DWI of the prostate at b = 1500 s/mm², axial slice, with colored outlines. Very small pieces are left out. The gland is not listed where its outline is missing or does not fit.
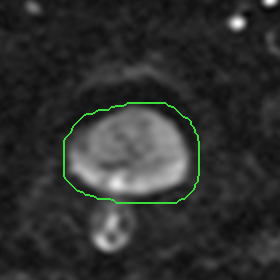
Green: the prostate.